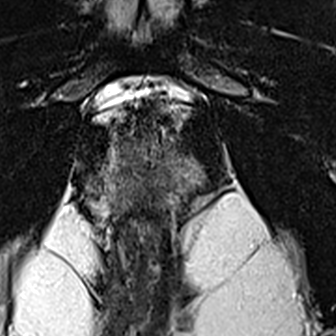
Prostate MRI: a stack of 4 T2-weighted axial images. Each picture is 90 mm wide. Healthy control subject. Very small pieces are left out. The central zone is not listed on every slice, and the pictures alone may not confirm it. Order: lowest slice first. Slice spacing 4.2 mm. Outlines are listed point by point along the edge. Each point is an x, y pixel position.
Picture 1. Position of the peripheral zone (PZ): outline 112,146 128,148 142,174 153,172 176,153 191,153 199,161 199,179 177,201 175,210 153,200 120,209 104,186.
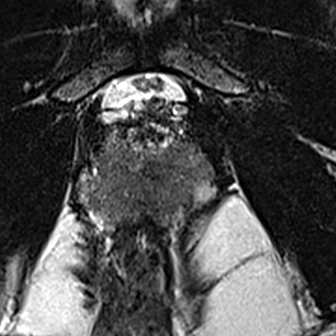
Picture 2. Anterior fibromuscular stroma (AFMS): outline 127,125 164,131 169,139 158,144 133,142 117,133.
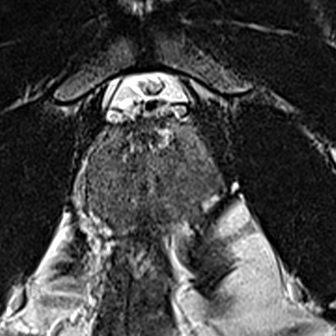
Picture 3. Anterior fibromuscular stroma (AFMS): outline 151,118 162,118 166,126 163,129 142,131 133,131 127,127 132,120.
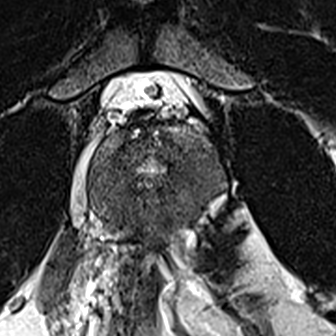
Picture 4. The anterior fibromuscular stroma (AFMS) is at outline 127,125 160,125 171,138 138,142 130,137.
At its widest the gland measures about 35 mm transverse by 28 mm anteroposterior. About 20% of the outlined gland is transition zone.